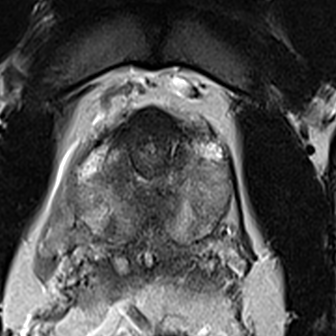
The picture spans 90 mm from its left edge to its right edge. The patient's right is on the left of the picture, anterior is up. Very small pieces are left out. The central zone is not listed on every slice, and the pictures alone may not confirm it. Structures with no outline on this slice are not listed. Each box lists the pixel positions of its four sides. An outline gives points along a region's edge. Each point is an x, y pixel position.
Findings: Prostate MRI, axial T2-weighted image. Position of the peripheral zone: outline (195, 133) (218, 149) (231, 171) (229, 212) (216, 230) (199, 242) (176, 240) (154, 224) (135, 238) (101, 238) (78, 202) (82, 162) (95, 143) (121, 147) (121, 195) (132, 206) (159, 208) (172, 206) (181, 195). Position of the transition zone: box left=121, top=122, right=188, bottom=180. Central zone (CZ): box left=119, top=169, right=183, bottom=208. The gland measures 41 mm transverse by 32 mm anteroposterior on this slice. The transition zone makes up about 20% of the gland's cross-section. The peripheral zone is hyperintense to the transition zone.